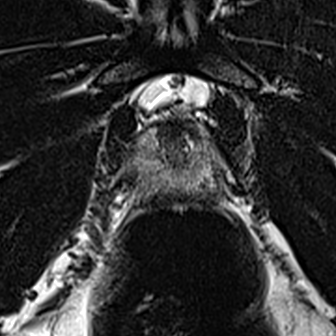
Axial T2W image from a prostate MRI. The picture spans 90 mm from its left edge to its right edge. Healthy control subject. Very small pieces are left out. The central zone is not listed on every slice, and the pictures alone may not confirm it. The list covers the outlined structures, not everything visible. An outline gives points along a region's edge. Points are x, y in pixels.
{"peripheral zone (PZ)": "outline (200, 126) (211, 132) (218, 144) (218, 165) (211, 181) (201, 189) (181, 195) (153, 189) (136, 168) (136, 147) (142, 137) (148, 131) (154, 131) (163, 153) (172, 164) (189, 165) (200, 148) (200, 141) (194, 130)", "anterior fibromuscular stroma": "outline (166, 122) (186, 122) (188, 129) (163, 129) (161, 124)"}